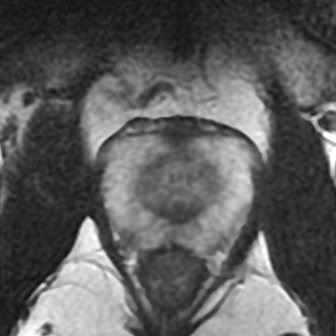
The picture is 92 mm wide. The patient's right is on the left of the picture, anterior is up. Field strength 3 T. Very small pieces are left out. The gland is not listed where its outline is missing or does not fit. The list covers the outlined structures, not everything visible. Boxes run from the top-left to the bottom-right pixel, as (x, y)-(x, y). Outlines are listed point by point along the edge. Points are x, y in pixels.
Prostate MRI, axial T2-weighted image. This slice is at the mid-gland. The prostate gland is at box (101, 115)-(259, 256). Central gland: box (139, 150)-(216, 225). Position of the periprostatic fat: outline (205, 44) (238, 54) (262, 83) (278, 129) (272, 159) (214, 122) (152, 113) (125, 122) (83, 162) (75, 112) (103, 73) (134, 54) (152, 51) (173, 60). It lies anterior to the gland. This slice has no outlined lesion. The gland measures 43 mm transverse by 38 mm anteroposterior on this slice. About 25% of the gland's area here is central gland.